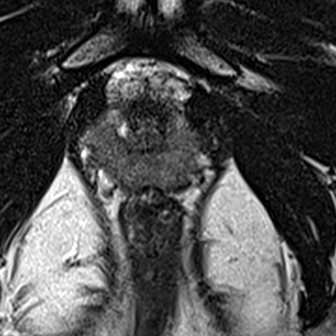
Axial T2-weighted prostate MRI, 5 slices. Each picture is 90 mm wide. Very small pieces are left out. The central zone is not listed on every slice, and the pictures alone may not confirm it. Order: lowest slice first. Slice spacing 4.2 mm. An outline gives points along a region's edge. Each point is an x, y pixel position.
Picture 1. Peripheral zone (PZ): outline 182,115 195,130 195,164 184,181 166,191 127,187 109,170 94,145 94,130 109,120 133,155 157,155 176,143 176,125.
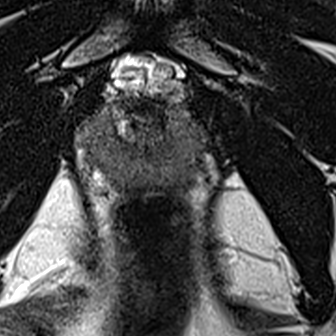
Picture 2. The transition zone (TZ) is at outline 115,104 127,109 164,111 172,122 169,143 142,149 126,142 110,119.
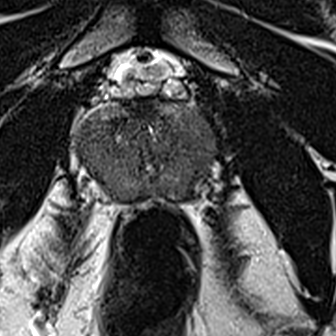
Picture 3. Transition zone (TZ): outline 127,113 155,113 172,122 169,162 143,166 116,148 112,126.
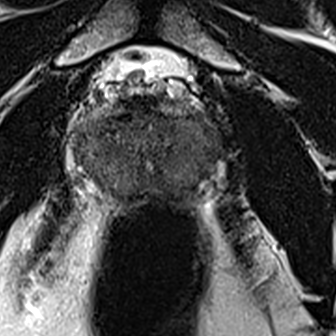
Picture 4. Position of the transition zone (TZ): outline 132,115 165,121 177,131 177,146 147,164 127,160 123,126.
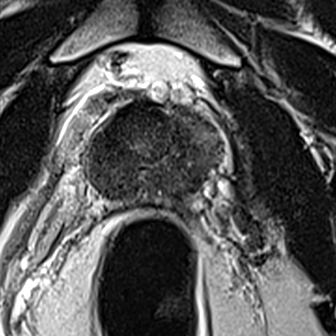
Picture 5. Transition zone (TZ): outline 140,127 168,127 174,152 165,159 142,159 120,151 119,142.
- Largest cross-section on picture 3: 36 x 27 mm (transverse x anteroposterior).
- The transition zone accounts for about 20% of the outlined gland volume.